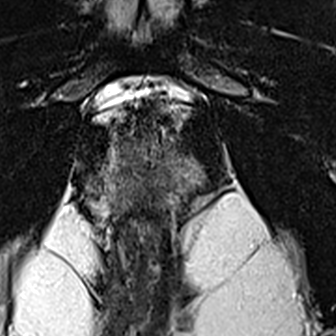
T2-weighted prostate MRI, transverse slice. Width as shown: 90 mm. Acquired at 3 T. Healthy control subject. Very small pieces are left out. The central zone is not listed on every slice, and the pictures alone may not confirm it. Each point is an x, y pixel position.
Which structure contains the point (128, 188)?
The peripheral zone (PZ).